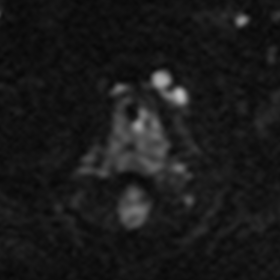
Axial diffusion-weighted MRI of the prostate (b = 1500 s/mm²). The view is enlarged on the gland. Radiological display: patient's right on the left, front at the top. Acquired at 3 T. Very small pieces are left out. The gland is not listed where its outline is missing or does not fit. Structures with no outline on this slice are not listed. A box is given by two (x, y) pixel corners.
- Position of the prostate: box (67, 62)-(195, 187).
- The lesion is in the left anterior gland, at box (144, 62)-(195, 110). It is hyperintense to the adjacent prostate tissue.